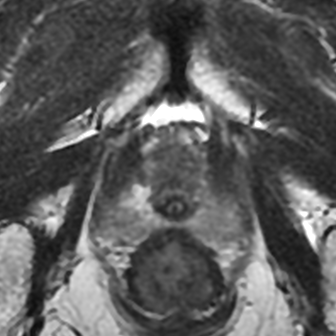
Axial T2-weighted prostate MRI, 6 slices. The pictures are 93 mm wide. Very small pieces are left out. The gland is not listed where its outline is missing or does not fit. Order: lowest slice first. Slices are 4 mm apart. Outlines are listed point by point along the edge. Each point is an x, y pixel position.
Picture 1, apex. The lesion is in the midline anterior gland, at outline 160,146 176,146 193,155 199,176 192,190 150,181 150,157.
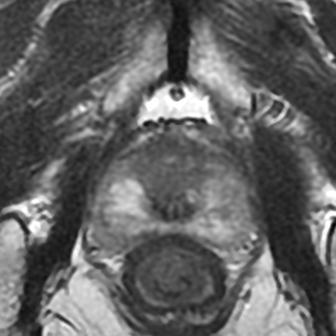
Picture 2, apex. Position of the central gland: outline 167,133 200,142 214,168 208,204 186,225 152,216 132,179 135,149. The lesion lies in the right anterior central gland, crossing the midline: outline 167,140 183,140 188,150 185,172 174,182 158,177 151,164 154,147.
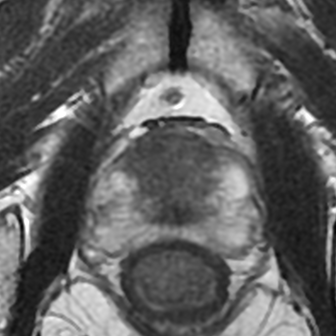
Picture 3, mid-gland. The central gland is at outline 166,124 208,131 227,159 225,196 202,217 155,221 133,207 121,182 123,144. The lesion lies in the left anterior central gland, crossing the midline: outline 155,133 197,137 212,147 212,162 198,171 171,167 156,157 149,142.
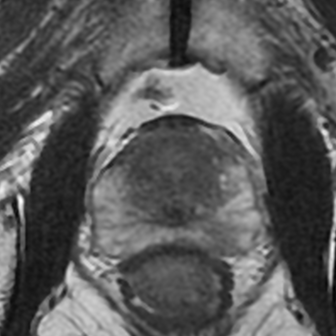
Picture 4, mid-gland. The central gland is at outline 171,119 196,121 221,140 233,187 207,227 148,234 113,210 106,171 133,136. The lesion is in the anterior central gland on both sides of the midline, at outline 163,127 191,127 206,134 215,148 213,170 173,189 148,189 124,177 119,158.
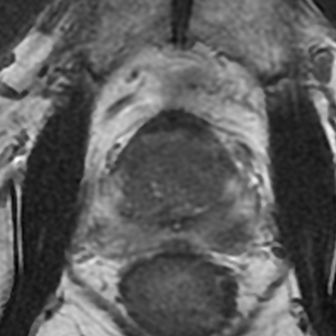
Picture 5, base. Central gland: outline 163,121 206,139 220,161 226,202 198,225 143,219 122,198 130,155. The lesion (left anterior central gland, crossing the midline): outline 180,137 196,140 210,159 215,189 208,203 192,201 177,183 171,160 152,154 158,142.
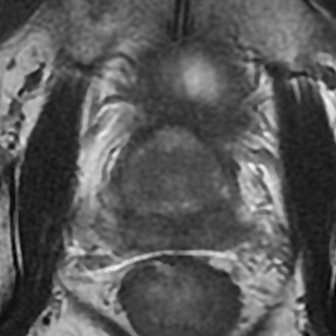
Picture 6, base. Central gland: outline 167,125 195,129 223,176 225,206 192,228 136,219 118,199 126,159 148,132. The lesion is in the anterior central gland on both sides of the midline, at outline 162,145 186,145 199,150 209,157 209,164 196,176 163,172 154,177 141,177 141,155 151,147.
Largest cross-section on picture 4: 48 x 39 mm (transverse x anteroposterior). The lesion is in the anterior central gland on both sides of the midline, apex to base, on pictures 1 to 6, largest on picture 4 (26 x 17 mm), about 4.0 mL; mildly hypointense to the adjacent tissue on picture 4. Outlined periprostatic fat: about 15 mL, or 0.5 times the gland's volume.